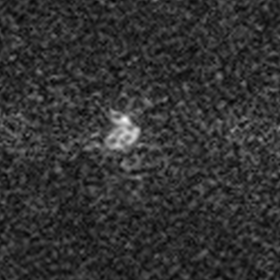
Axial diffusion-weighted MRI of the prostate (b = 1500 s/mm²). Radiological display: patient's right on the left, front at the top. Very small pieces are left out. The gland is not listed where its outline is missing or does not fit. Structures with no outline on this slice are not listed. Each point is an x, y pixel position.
- The lesion (prostate region, mostly right of the midline): (125, 132).